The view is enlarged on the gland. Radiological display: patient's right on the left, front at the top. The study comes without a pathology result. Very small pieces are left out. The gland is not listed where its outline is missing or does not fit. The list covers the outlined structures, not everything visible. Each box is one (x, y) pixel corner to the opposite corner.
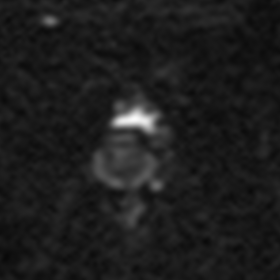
- Axial diffusion-weighted MRI of the prostate (b = 1500 s/mm²).
- Position of the prostate gland: box (74, 95) to (177, 198).
- The lesion is in the left anterior gland, crossing the midline, at box (109, 95) to (161, 137). Relative to the tissue around it, it is markedly hyperintense.